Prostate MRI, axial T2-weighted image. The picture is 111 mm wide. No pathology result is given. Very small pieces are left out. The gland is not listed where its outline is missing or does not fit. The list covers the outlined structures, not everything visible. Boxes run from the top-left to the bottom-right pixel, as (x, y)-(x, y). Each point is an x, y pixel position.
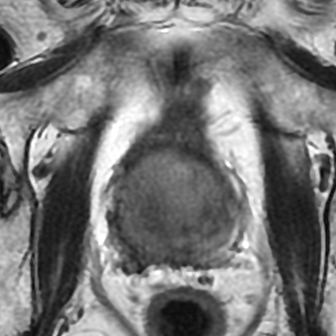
{"level": "mid-gland", "prostate": "box (104, 139)-(247, 275)", "periprostatic adipose tissue": "(140, 110); (232, 135); anterior to and on both sides of the gland; 0.7 times the gland's area", "lesion": "right posterior gland; box (113, 191)-(181, 265); 29 x 19 mm"}